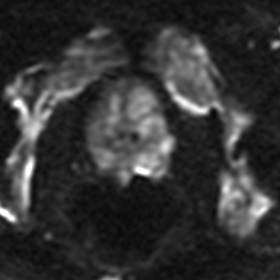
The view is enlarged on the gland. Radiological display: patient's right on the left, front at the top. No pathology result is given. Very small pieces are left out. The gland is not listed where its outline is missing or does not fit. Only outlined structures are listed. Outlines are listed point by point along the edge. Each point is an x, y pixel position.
- Axial diffusion-weighted MRI of the prostate (b = 1500 s/mm²).
- Prostate: outline 123,68 134,68 150,76 165,91 175,106 190,150 184,166 162,190 135,190 121,181 93,173 80,147 80,129 95,108 103,81 111,80.
- The lesion is in the left side of the gland, at outline 133,80 155,96 162,113 162,136 172,149 172,165 160,180 136,178 130,172 130,164 142,152 142,144 125,112 127,91. It takes up about 30% of the gland's cross-section. Relative to the tissue around it, it is markedly hyperintense.